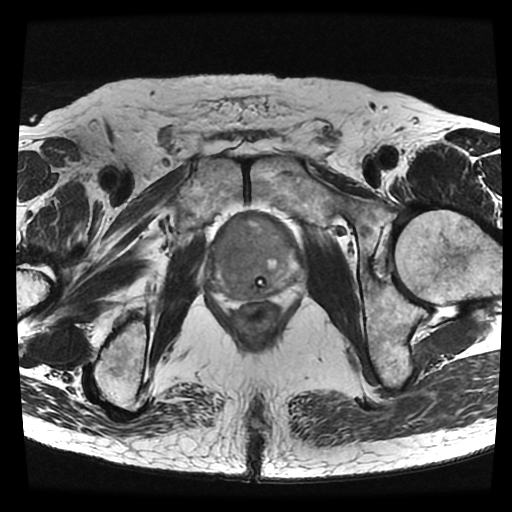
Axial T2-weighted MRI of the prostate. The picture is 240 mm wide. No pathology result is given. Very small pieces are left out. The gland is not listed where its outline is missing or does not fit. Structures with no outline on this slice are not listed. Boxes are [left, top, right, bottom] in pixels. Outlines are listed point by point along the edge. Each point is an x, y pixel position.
- The prostate gland is at box [213, 212, 299, 300].
- Periprostatic adipose tissue: outline 243,198 258,198 289,209 307,230 309,245 306,257 297,252 292,234 287,228 259,212 242,212 229,218 217,228 210,244 202,246 207,222 229,204. It is outlined anterior to and on both sides of the prostate. In the midline the fat in front of the gland is 7 mm thick.
- The lesion (left anterior gland, crossing the midline): box [238, 215, 291, 259]. It measures 30 x 14 mm.
- The gland measures 40 mm transverse by 41 mm anteroposterior on this slice.